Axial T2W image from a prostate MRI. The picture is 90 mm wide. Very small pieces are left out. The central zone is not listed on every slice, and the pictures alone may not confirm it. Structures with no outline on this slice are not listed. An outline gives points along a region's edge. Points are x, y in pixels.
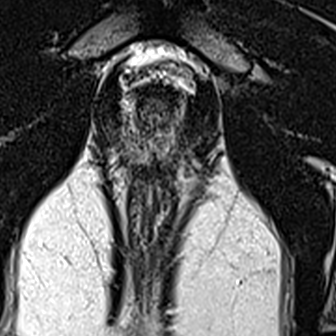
Findings: Position of the peripheral zone: outline (129, 97) (136, 100) (139, 127) (143, 134) (165, 132) (184, 101) (184, 127) (180, 138) (167, 159) (158, 166) (134, 166) (128, 160) (121, 116) (123, 105). Anterior fibromuscular stroma (AFMS): outline (143, 88) (166, 88) (171, 95) (138, 97) (138, 91).